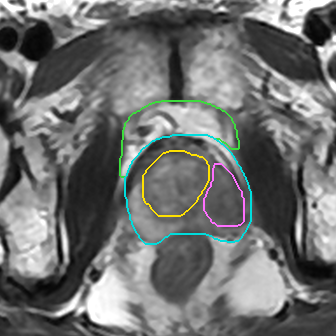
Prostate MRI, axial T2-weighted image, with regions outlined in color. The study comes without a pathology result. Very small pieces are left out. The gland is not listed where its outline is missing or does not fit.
The yellow line outlines the central gland. The green line outlines the periprostatic fat. Outlined in cyan: the prostate. The magenta line outlines a lesion in the left peripheral zone.
The slice passes through the prostate at the mid-gland. Relative to the tissue around it, the lesion is mildly hypointense. The central gland makes up about 35% of the gland's cross-section.